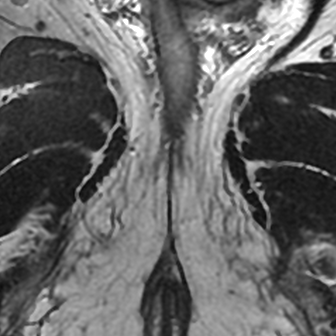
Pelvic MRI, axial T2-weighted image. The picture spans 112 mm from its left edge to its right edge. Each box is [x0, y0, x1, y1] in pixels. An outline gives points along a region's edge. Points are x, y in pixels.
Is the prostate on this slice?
No. The slice is inferior to the prostate apex.